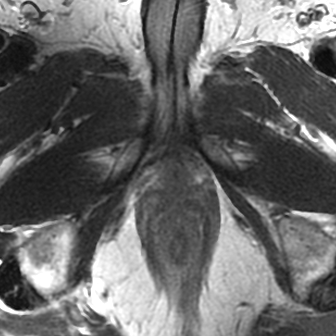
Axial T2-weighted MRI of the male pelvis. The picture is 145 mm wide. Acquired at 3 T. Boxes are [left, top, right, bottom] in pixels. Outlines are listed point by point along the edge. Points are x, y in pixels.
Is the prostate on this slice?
This slice does not pass through the prostate. The slice lies below the apex of the gland.